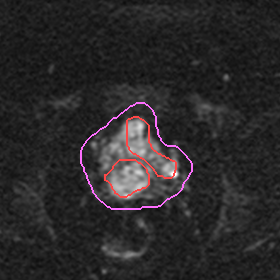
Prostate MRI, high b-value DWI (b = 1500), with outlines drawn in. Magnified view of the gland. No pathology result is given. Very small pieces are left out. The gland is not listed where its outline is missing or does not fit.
- Magenta: the prostate.
- Red: a lesion in the gland on both sides of the midline, in 2 parts on this slice.
Relative to the tissue around it, the lesion is markedly hyperintense.